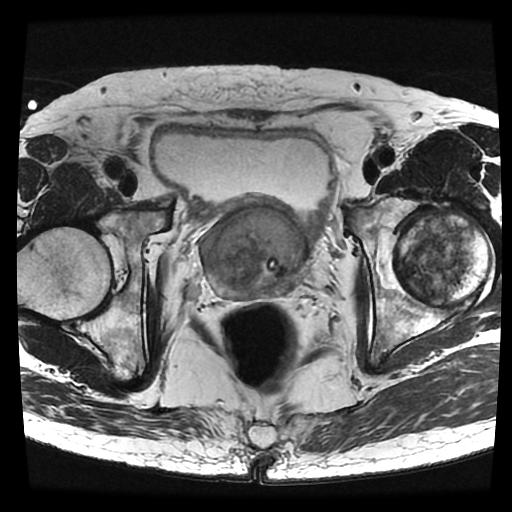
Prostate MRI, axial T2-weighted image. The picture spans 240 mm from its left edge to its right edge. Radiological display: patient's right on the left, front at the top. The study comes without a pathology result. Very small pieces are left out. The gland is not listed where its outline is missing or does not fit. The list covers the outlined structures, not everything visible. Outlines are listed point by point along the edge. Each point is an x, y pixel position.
Findings: Prostate: outline (252, 203) (271, 203) (296, 215) (308, 236) (310, 257) (303, 278) (286, 296) (230, 304) (211, 290) (197, 261) (197, 241) (226, 213). The central gland is at outline (231, 220) (245, 224) (265, 256) (263, 279) (255, 287) (232, 288) (208, 271) (209, 239). The lesion (left anterior gland): outline (253, 206) (286, 217) (306, 238) (302, 261) (293, 269) (285, 269) (272, 250) (257, 241) (245, 225) (245, 215). Size on this slice: 35 x 18 mm. The gland measures 53 mm transverse by 47 mm anteroposterior on this slice.